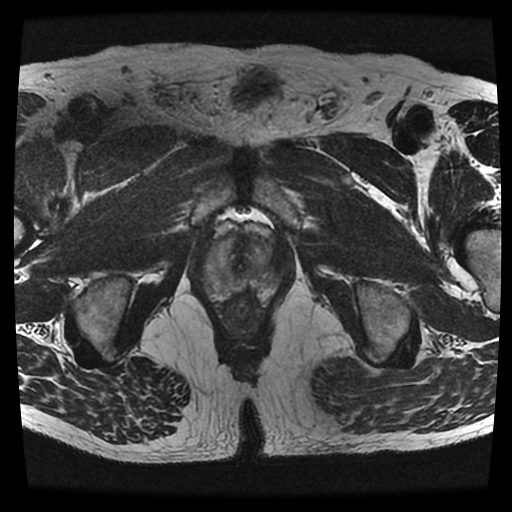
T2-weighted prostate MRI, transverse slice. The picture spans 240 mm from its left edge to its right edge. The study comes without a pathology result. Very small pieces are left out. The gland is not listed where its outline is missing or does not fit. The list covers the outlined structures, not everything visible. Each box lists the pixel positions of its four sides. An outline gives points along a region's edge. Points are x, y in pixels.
- Position of the prostate: box left=200, top=226, right=285, bottom=301.
- Position of the periprostatic fat: outline (228, 205) (258, 208) (275, 222) (275, 228) (265, 228) (256, 224) (235, 225) (230, 222) (216, 224) (215, 215). It is outlined anterior to the prostate. Anterior midline fat thickness: 8 mm.
- The lesion (left side of the gland): box left=239, top=238, right=275, bottom=279. Size on this slice: 22 x 16 mm.
- On this slice the prostate is 40 mm wide and 35 mm front to back.